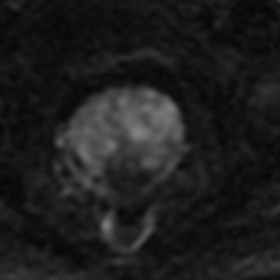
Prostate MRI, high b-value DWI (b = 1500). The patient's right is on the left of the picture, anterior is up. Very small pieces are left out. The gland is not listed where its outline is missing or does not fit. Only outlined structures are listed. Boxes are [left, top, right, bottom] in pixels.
Prostate gland: box [53, 76, 190, 207]. No lesion is outlined on this slice.